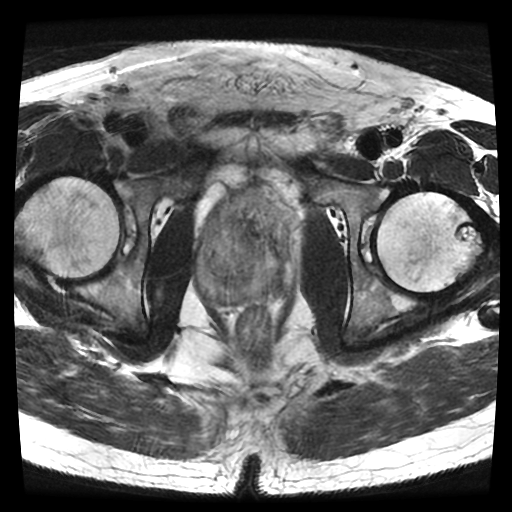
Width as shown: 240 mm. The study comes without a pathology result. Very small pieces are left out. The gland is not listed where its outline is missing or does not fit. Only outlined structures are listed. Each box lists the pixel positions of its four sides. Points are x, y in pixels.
- Axial T2-weighted MRI of the prostate.
- The slice passes through the prostate at the mid-gland.
- The prostate is at box left=194, top=183, right=300, bottom=307.
- Position of the periprostatic adipose tissue: (225, 178). It is outlined anterior to and on both sides of the prostate, more on the right. Anterior midline fat thickness: 8 mm. Fat-to-gland area ratio on this slice: about 0.3.
- The lesion lies in the left side of the gland: (280, 235). It measures 22 x 11 mm. It is mildly hypointense to the adjacent prostate tissue.
- The gland measures 50 mm transverse by 58 mm anteroposterior on this slice.